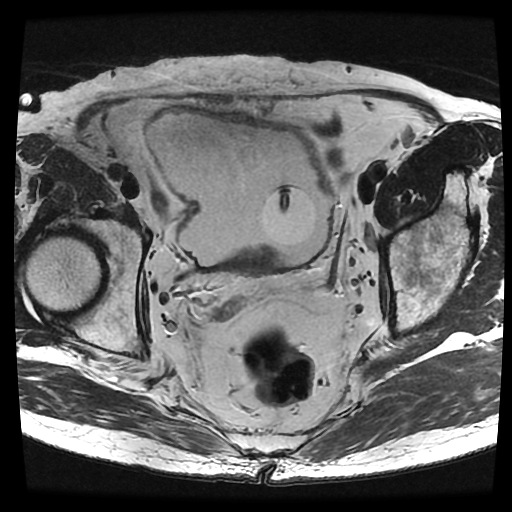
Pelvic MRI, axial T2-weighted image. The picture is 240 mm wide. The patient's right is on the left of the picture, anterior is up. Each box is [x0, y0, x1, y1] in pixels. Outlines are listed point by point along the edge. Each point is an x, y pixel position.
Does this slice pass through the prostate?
No. The slice lies above the base of the gland.